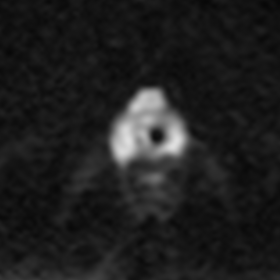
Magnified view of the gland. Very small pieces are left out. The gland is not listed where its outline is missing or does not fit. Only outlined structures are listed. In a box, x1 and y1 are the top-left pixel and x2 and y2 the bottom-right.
Prostate MRI, high b-value DWI (b = 1500). Position of the prostate: box x1=98 y1=80 x2=198 y2=177. The lesion lies in the gland on both sides of the midline: box x1=105 y1=87 x2=191 y2=166. It occupies about 60% of the gland on this slice.